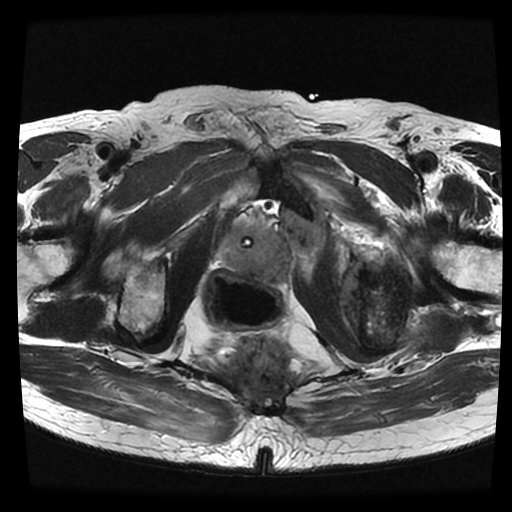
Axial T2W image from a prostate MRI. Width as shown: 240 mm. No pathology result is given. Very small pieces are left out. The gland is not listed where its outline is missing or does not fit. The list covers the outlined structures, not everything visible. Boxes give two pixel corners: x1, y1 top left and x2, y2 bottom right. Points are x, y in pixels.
{"level": "apex", "prostate": "box x1=221 y1=219 x2=290 y2=285", "periprostatic fat": "(270, 207); anterior to the gland; 4 mm thick in the anterior midline", "lesion": "left side of the gland, crossing the midline; box x1=235 y1=226 x2=287 y2=282; 28 x 23 mm; about 50% of the gland's cross-section", "gland size": "32 x 31 mm (transverse x anteroposterior)"}